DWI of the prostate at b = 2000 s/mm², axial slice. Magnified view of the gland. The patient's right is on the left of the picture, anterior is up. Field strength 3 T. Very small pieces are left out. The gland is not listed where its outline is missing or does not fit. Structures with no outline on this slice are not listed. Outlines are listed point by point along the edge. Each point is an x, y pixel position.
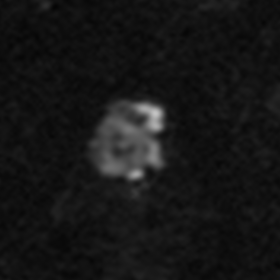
Prostate gland: outline 120,94 146,94 166,107 173,148 169,169 155,183 117,183 90,166 93,121 103,101. The lesion is in the left anterior gland, at outline 135,107 159,107 163,111 162,138 145,138 141,134. Relative to the tissue around it, it is markedly hyperintense.